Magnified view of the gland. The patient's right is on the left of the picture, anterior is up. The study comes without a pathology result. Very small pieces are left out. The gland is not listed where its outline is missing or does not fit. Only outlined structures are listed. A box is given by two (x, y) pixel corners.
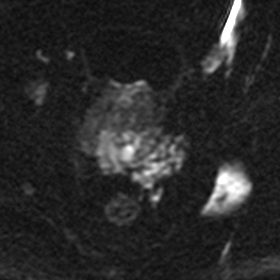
DWI of the prostate at b = 1500 s/mm², axial slice. Position of the prostate: box (69, 87)-(188, 192). The lesion lies in the gland on both sides of the midline: box (83, 126)-(177, 181). It occupies about 40% of the gland on this slice. It is markedly hyperintense to the adjacent prostate tissue.